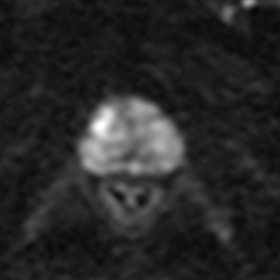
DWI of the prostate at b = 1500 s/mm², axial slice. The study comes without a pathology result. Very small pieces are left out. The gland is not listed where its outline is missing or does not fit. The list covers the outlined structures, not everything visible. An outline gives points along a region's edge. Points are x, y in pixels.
Findings: Position of the prostate: outline (115, 85) (166, 107) (177, 118) (188, 137) (188, 164) (180, 176) (88, 180) (73, 169) (72, 135) (80, 107). The lesion (right side of the gland): outline (99, 103) (119, 103) (128, 115) (124, 138) (111, 149) (94, 149) (83, 140) (83, 115). Relative to the tissue around it, it is hyperintense.